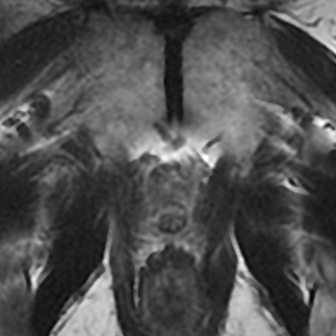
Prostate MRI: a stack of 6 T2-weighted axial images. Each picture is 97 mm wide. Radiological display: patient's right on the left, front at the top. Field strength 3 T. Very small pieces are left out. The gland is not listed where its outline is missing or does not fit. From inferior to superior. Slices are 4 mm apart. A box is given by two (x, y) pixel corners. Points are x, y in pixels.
Picture 1, apex. Position of the periprostatic adipose tissue: (206, 143). Lesion 1 (anterior gland on both sides of the midline): (181, 176).
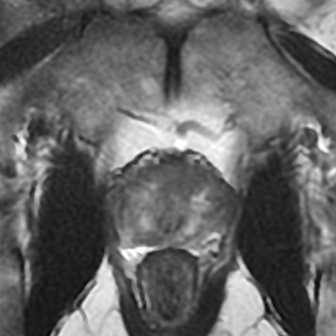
Picture 2, apex. Periprostatic adipose tissue: (198, 119). Lesion 1 lies in the anterior gland on both sides of the midline: box (133, 151)-(215, 194). Lesion 2 lies in the right posterior peripheral zone: (145, 237).
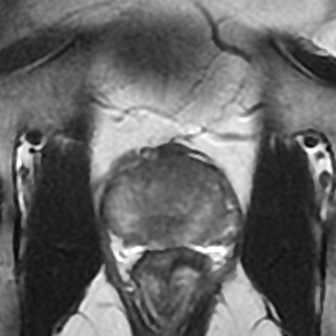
Picture 3, mid-gland. Periprostatic adipose tissue: (226, 113). Lesion 1 lies in the anterior gland on both sides of the midline: (158, 164). Lesion 2 is in the right posterior peripheral zone, at (149, 228).
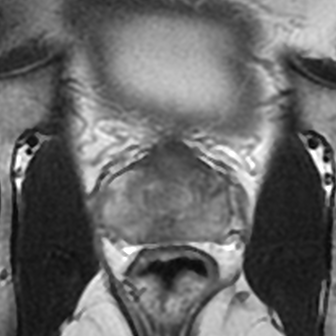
Picture 4, mid-gland. Position of the periprostatic adipose tissue: (101, 130). Lesion 2 (right posterior peripheral zone, crossing the midline): (163, 230).
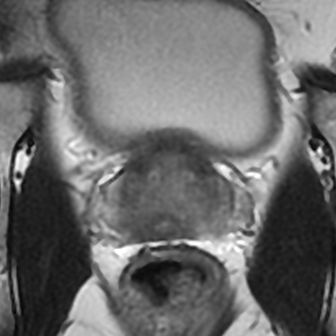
Picture 5, base. The prostate gland is at box (85, 127)-(255, 249).
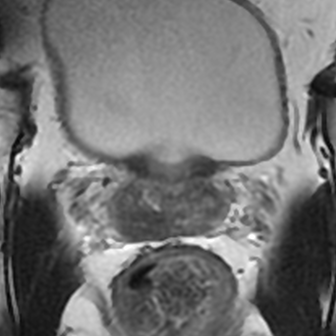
Picture 6, base. Prostate gland: box (88, 155)-(247, 242).
The gland measures 49 x 35 x 24 mm (transverse x anteroposterior x craniocaudal), with an outlined volume of about 23 mL. Lesion 1 is in the anterior gland on both sides of the midline, apex to mid-gland, on pictures 1 to 3, largest on picture 2 (24 x 12 mm), about 1.6 mL; mildly hypointense to the adjacent tissue on picture 2. Lesion 2 is in the right posterior peripheral zone, apex to mid-gland, on pictures 2 to 4, about 0.8 mL; mildly hypointense to the adjacent tissue on picture 3.